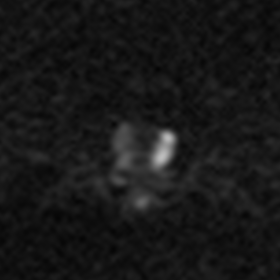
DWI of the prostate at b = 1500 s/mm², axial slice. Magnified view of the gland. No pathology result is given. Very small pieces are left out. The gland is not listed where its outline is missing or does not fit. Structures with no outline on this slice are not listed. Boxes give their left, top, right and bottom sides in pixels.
- The prostate is at box left=108, top=115, right=189, bottom=192.
- The lesion lies in the left side of the gland, crossing the midline: box left=138, top=126, right=175, bottom=181. It occupies about 30% of the gland on this slice. It is markedly hyperintense to the adjacent prostate tissue.